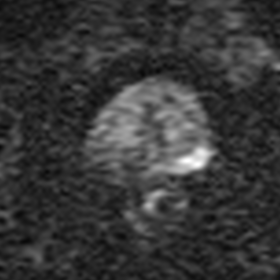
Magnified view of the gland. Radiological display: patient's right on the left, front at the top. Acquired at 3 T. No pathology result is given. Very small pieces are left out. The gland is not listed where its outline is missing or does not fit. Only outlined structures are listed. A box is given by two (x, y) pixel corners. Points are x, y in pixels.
Axial diffusion-weighted MRI of the prostate (b = 2000 s/mm²). Position of the prostate gland: box (79, 71)-(219, 188). The lesion is in the left posterior gland, at (196, 157). It is markedly hyperintense to the adjacent prostate tissue.